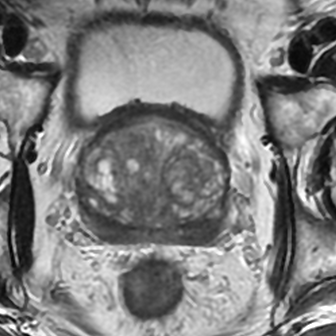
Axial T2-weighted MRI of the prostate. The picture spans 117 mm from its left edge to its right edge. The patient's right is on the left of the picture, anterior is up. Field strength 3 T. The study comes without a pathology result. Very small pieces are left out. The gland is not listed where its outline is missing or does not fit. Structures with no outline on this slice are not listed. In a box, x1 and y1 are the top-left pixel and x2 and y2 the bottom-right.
{"level": "base", "prostate gland": "box x1=74 y1=103 x2=234 y2=251", "central gland": "box x1=80 y1=116 x2=228 y2=228", "lesion": "none outlined", "gland size": "55 x 52 mm (transverse x anteroposterior)", "central gland share": "about 65% of the gland's area"}